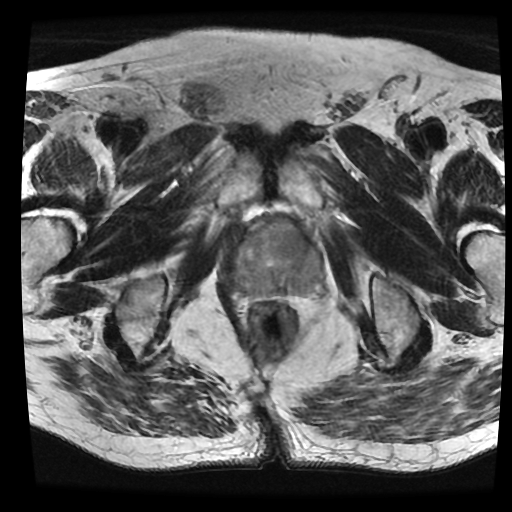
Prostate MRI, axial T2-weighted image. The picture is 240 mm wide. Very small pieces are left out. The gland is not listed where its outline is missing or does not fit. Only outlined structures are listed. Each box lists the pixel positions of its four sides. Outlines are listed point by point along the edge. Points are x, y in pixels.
- Position of the prostate gland: box left=223, top=213, right=332, bottom=303.
- Position of the periprostatic adipose tissue: outline (264, 197) (270, 199) (284, 198) (291, 200) (304, 207) (308, 212) (308, 218) (284, 211) (268, 212) (256, 217) (252, 223) (239, 224) (237, 221) (237, 214) (240, 209) (249, 201). It lies anterior to the gland. Its area is about 0.1 times that of the gland on this slice.
- The lesion lies in the left posterior gland: box left=271, top=240, right=326, bottom=297. Size on this slice: 29 x 22 mm. It takes up about 30% of the gland's cross-section.